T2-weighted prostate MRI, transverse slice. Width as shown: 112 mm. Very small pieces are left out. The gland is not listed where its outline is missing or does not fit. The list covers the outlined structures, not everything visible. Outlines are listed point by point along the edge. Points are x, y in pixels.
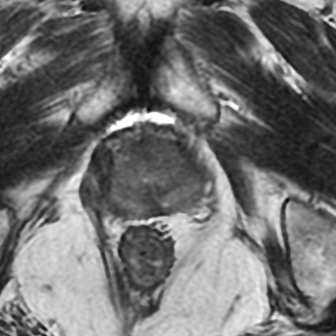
Findings: Prostate: outline 146,121 182,130 215,171 215,197 176,219 114,222 92,200 92,162 112,132. Position of the periprostatic fat: outline 131,101 151,107 172,108 185,117 185,127 147,122 127,126 110,135 100,133 103,117 112,109. It lies anterior to the gland. Fat-to-gland area ratio on this slice: about 0.2. The lesion is in the left posterior gland, at outline 163,163 195,165 207,180 205,198 173,215 150,212 144,177. It measures 21 x 17 mm. It takes up about 25% of the gland's cross-section.